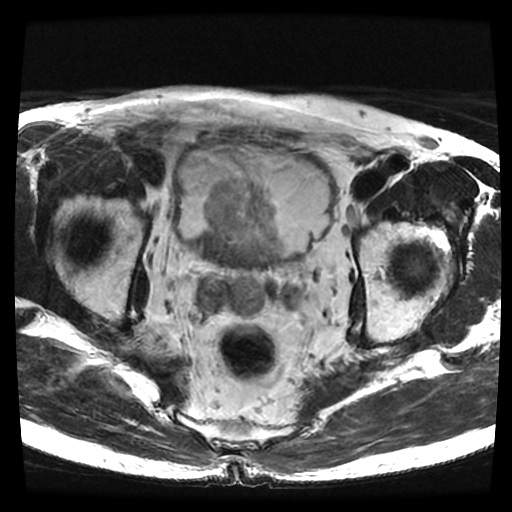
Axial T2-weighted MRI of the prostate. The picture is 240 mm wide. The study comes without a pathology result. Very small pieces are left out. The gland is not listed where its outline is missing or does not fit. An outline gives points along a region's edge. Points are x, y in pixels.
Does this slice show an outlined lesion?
Yes, one.
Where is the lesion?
Outline (204, 268) (256, 279) (268, 291) (264, 312) (251, 321) (200, 315) (194, 307) (194, 290).
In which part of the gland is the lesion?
In the prostate region, mostly right of the midline.